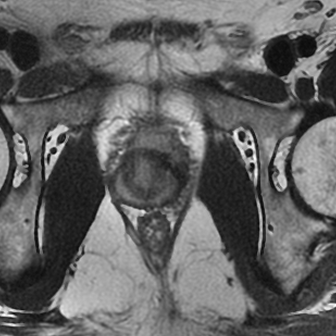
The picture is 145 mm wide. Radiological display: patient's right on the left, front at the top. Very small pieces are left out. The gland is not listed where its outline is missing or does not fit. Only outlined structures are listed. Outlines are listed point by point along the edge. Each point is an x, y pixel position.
Findings: Axial T2-weighted MRI of the prostate. The slice passes through the prostate at the mid-gland. Position of the prostate gland: outline 145,123 176,129 199,158 197,190 167,212 125,209 105,188 109,158. The periprostatic fat is at outline 119,83 147,90 189,89 198,93 212,125 206,160 202,161 192,142 176,127 152,120 140,122 127,130 100,168 96,149 98,129 107,96. It is outlined anterior to the prostate. Anterior midline fat thickness: 13 mm. Fat-to-gland area ratio on this slice: about 0.8. The lesion lies in the left side of the gland: outline 176,156 188,160 193,167 192,183 181,193 174,191 168,171 168,161. Size on this slice: 16 x 11 mm. It is hypointense to the adjacent prostate tissue.